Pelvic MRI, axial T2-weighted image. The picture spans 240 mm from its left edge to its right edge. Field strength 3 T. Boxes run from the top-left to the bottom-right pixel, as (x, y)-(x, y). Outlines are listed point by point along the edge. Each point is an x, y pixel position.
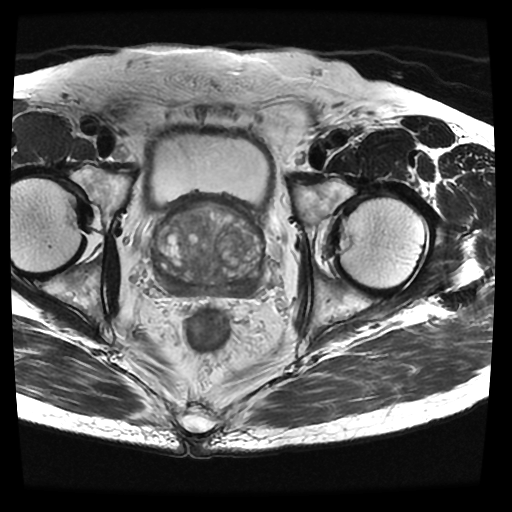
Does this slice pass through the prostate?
Yes.
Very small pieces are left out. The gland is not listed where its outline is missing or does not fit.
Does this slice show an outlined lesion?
No.
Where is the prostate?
Outline (200, 191) (242, 199) (266, 227) (269, 264) (258, 296) (181, 303) (152, 288) (150, 230) (161, 215).
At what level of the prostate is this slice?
Base.
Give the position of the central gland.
Outline (202, 201) (233, 206) (263, 232) (263, 264) (248, 278) (219, 286) (161, 277) (153, 256) (156, 234) (170, 216).